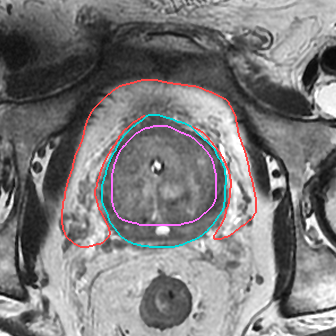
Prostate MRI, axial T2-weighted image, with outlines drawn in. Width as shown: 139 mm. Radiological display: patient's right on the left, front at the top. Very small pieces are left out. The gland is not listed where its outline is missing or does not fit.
Outlines: Outlined in magenta: the central gland. Outlined in red: the periprostatic fat. Outlined in cyan: the prostate.
About 70% of the gland's area here is central gland.